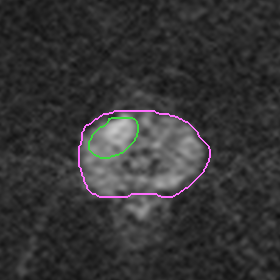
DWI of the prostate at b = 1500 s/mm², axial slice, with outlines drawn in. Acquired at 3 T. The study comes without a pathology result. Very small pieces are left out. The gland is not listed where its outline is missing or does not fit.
Outlined in magenta: the prostate. Green: a lesion in the right anterior gland.
Relative to the tissue around it, the lesion is hyperintense.